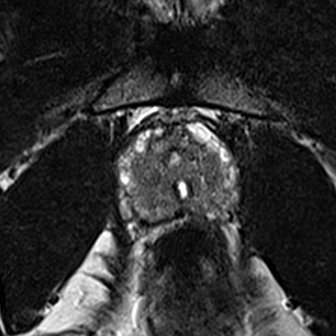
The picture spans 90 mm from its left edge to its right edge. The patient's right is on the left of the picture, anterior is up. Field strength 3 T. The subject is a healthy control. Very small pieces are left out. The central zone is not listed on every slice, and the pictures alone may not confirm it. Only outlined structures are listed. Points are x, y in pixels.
Findings: Axial T2-weighted MRI of the prostate. The peripheral zone (PZ) is at (136, 168). The transition zone is at (182, 178). The anterior fibromuscular stroma is at (175, 138). The gland measures 32 mm transverse by 27 mm anteroposterior on this slice. About 30% of the gland's area here is transition zone.